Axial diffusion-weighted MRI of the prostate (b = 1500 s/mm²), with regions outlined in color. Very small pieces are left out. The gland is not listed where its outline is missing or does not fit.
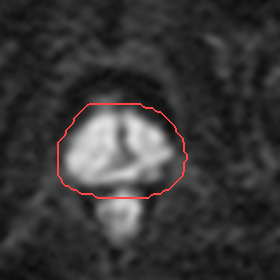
{"red": "prostate gland"}